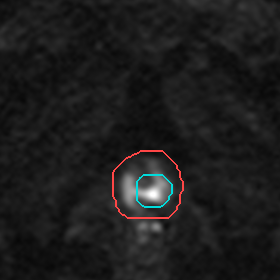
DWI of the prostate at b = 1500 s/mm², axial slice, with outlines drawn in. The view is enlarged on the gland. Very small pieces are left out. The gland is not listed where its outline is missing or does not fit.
Red: the prostate gland. Cyan: a lesion in the left side of the gland, crossing the midline.
Relative to the tissue around it, the lesion is markedly hyperintense.